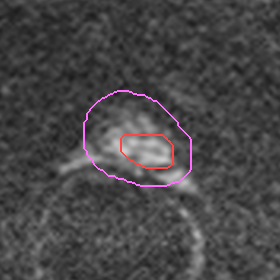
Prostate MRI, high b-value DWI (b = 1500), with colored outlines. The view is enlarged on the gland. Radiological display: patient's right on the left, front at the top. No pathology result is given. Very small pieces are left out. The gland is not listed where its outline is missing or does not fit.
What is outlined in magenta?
The prostate gland.
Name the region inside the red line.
A lesion in the prostate region, mostly left of the midline.
The lesion is markedly hyperintense to the adjacent prostate tissue.